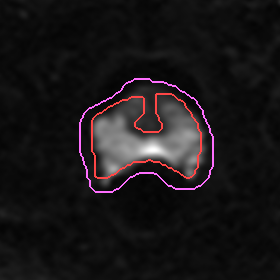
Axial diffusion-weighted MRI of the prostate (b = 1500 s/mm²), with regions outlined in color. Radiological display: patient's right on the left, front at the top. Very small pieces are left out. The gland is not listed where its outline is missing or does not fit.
Outlined in magenta: the prostate. Outlined in red: a lesion in the gland on both sides of the midline.